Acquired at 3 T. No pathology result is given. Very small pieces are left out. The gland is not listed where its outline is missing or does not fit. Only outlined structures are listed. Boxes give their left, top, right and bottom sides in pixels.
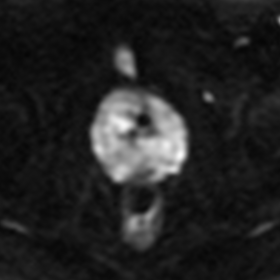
Prostate MRI, high b-value DWI (b = 1500). The prostate is at box left=82, top=83, right=194, bottom=188. The lesion (gland on both sides of the midline): box left=91, top=100, right=185, bottom=180. It occupies about 50% of the gland on this slice.